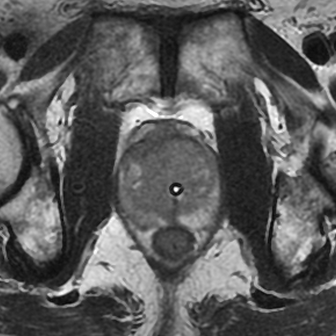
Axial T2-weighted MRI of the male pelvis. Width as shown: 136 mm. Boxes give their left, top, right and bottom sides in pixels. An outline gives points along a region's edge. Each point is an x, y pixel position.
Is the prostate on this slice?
Yes.
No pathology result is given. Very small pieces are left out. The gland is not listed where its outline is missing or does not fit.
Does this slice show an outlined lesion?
Yes, one.
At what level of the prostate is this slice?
Mid-gland.
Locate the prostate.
Outline (145, 119) (186, 121) (206, 134) (225, 177) (222, 213) (213, 226) (140, 230) (117, 208) (119, 148).
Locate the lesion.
Outline (152, 135) (168, 140) (164, 152) (157, 159) (167, 174) (170, 192) (161, 208) (145, 214) (128, 198) (122, 173) (132, 147).
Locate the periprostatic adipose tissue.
Outline (186, 92) (203, 97) (214, 109) (218, 127) (217, 155) (202, 132) (181, 121) (146, 120) (138, 124) (115, 148) (119, 114) (131, 98) (156, 94) (170, 99).
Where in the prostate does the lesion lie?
In the right side of the gland.